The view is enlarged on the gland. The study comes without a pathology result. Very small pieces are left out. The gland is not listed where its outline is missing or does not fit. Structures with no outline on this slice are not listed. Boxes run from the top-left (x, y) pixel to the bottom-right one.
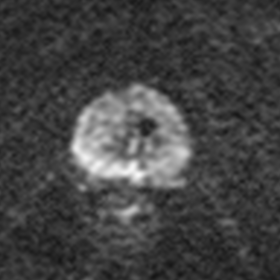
{"study": "DWI of the prostate at b = 1500 s/mm², axial slice", "prostate gland": "box (64, 87) to (201, 195)", "lesion": "left posterior gland; box (131, 145) to (190, 189)"}